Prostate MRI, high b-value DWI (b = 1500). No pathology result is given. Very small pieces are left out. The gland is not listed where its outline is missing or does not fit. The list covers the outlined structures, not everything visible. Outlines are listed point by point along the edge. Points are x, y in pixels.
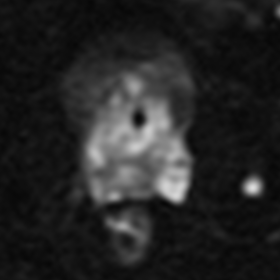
Position of the prostate gland: outline 120,70 144,75 166,89 171,112 192,141 200,192 187,211 161,211 150,204 97,212 81,192 74,148 103,86. The lesion lies in the left posterior gland: outline 165,135 180,135 190,155 180,201 164,201 148,188. It is hyperintense to the adjacent prostate tissue.